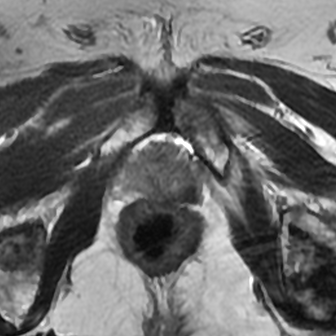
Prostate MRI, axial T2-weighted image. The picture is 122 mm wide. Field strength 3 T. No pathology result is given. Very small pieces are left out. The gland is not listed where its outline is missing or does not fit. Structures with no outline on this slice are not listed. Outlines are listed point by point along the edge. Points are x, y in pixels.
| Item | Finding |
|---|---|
| Prostate gland | outline 158,138 194,151 217,193 214,213 173,213 119,195 120,168 |
| Periprostatic adipose tissue | outline 155,125 170,125 182,130 195,142 195,151 166,139 148,142 145,146 134,151 126,149 126,143 130,138; anterior to the gland; 0.2 times the gland's area |
| Lesion | left side of the gland; outline 177,158 194,162 208,196 206,210 179,208 160,193 160,167; 22 x 15 mm; about 35% of the gland's cross-section |